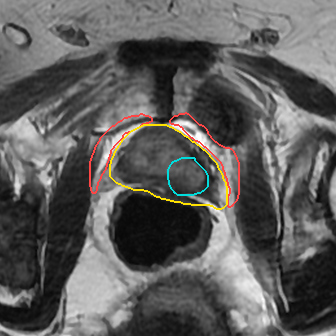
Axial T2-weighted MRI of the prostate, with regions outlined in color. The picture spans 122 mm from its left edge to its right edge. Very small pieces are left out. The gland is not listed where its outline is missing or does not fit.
- Red: the periprostatic adipose tissue.
- Outlined in yellow: the prostate gland.
- Cyan: a lesion in the left posterior gland.
This slice is at the mid-gland. On this slice the prostate is 42 mm wide and 30 mm front to back.